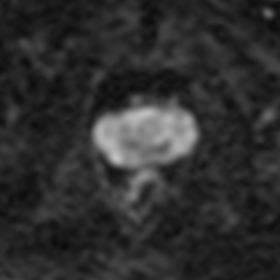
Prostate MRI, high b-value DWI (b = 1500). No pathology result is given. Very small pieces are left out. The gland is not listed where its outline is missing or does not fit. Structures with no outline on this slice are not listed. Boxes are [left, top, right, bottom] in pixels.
{"prostate gland": "box [83, 91, 209, 176]", "lesion": "gland on both sides of the midline; box [94, 106, 194, 172]; about 50% of the gland's cross-section"}